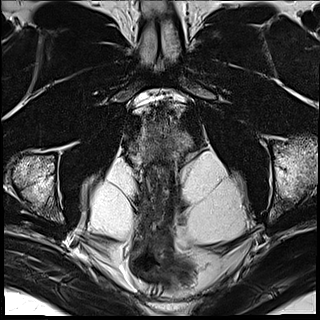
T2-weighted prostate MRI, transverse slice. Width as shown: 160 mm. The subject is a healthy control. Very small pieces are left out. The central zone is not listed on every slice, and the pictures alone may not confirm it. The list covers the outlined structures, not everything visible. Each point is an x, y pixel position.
The peripheral zone (PZ) is at (176, 143).